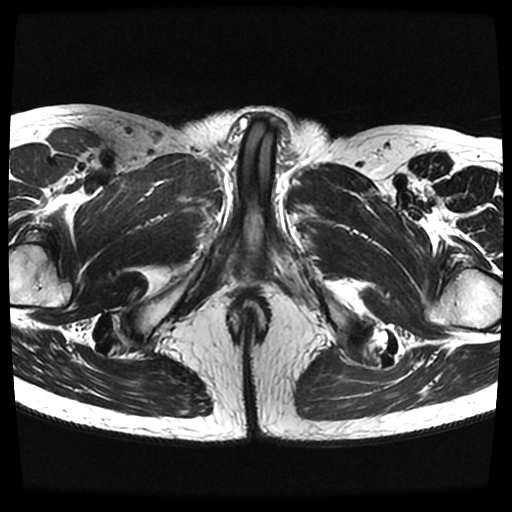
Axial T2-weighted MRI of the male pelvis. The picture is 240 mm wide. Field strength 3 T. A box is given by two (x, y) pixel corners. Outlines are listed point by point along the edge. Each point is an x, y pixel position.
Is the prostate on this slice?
This slice does not pass through the prostate. The slice lies below the apex of the gland.